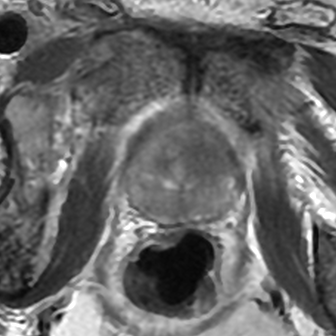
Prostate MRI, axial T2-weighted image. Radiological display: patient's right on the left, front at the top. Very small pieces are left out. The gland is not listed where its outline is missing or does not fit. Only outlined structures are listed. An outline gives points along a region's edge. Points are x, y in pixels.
{"prostate gland": "outline 199,111 231,138 244,171 243,199 227,218 200,224 139,213 130,186 139,129", "central gland": "outline 168,129 198,129 218,142 230,160 228,182 169,193 144,180 148,149", "periprostatic adipose tissue": "outline 187,97 200,97 233,109 258,136 264,180 264,196 257,210 262,261 255,259 242,240 245,167 230,140 202,112 164,115 140,126 125,177 131,204 148,232 127,255 100,253 103,222 99,195 112,130 136,105 155,99; anterior to and on both sides of the gland", "lesion": "none outlined", "central gland share": "about 40% of the gland's area"}